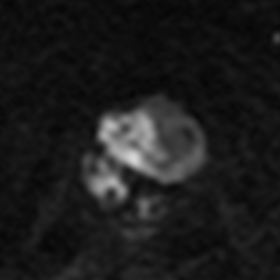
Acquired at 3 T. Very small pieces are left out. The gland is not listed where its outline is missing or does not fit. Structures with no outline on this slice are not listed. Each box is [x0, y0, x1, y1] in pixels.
{"study": "Axial diffusion-weighted MRI of the prostate (b = 1500 s/mm²)", "prostate": "box [78, 91, 210, 210]", "lesion": "right side of the gland, crossing the midline; box [88, 106, 164, 206]; about 45% of the gland's cross-section; markedly hyperintense to the adjacent tissue"}